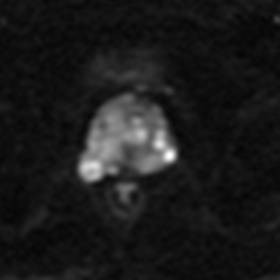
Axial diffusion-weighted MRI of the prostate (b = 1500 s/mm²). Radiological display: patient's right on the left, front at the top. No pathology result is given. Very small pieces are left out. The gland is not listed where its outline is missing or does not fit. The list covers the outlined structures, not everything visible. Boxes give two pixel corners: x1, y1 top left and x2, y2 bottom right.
Findings: The prostate gland is at box x1=61 y1=86 x2=198 y2=204. Lesion 1 is in the right posterior gland, at box x1=71 y1=143 x2=110 y2=189. Relative to the tissue around it, it is hyperintense. Lesion 2 lies in the left side of the gland: box x1=144 y1=116 x2=186 y2=171. It is hyperintense to the adjacent prostate tissue.